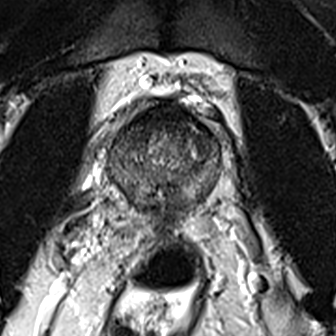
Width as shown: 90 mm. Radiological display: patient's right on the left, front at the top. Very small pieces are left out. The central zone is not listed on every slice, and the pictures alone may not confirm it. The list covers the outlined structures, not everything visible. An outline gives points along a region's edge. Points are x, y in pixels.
Axial T2-weighted MRI of the prostate. Peripheral zone (PZ): outline 135,124 138,142 134,147 134,165 143,176 156,183 179,183 193,177 203,167 216,139 223,146 223,168 214,187 188,209 142,208 134,204 110,172 110,153 115,143 125,129. Position of the transition zone (TZ): outline 158,119 192,125 206,135 211,151 195,164 151,162 138,146 137,131. The central zone (CZ) is at outline 136,150 152,161 165,165 202,165 199,172 186,181 160,184 139,169. Anterior fibromuscular stroma (AFMS): outline 153,110 176,110 187,114 201,122 212,136 176,120 157,120 138,125 138,118 142,118. On this slice the prostate is 31 mm wide and 27 mm front to back.